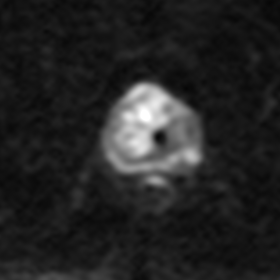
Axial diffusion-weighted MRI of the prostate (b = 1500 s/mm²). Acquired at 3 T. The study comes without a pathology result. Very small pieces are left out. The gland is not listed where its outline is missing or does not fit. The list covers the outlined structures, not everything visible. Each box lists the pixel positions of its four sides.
{"prostate": "box left=91, top=73, right=216, bottom=187", "lesion": "right side of the gland, crossing the midline; box left=105, top=80, right=180, bottom=166; about 45% of the gland's cross-section; markedly hyperintense to the adjacent tissue"}